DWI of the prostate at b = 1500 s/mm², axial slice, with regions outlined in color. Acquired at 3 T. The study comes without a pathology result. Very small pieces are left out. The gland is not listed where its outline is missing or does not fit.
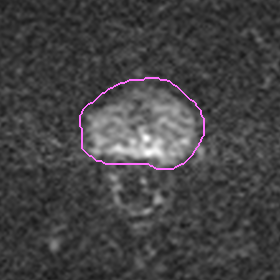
{"magenta": "prostate gland"}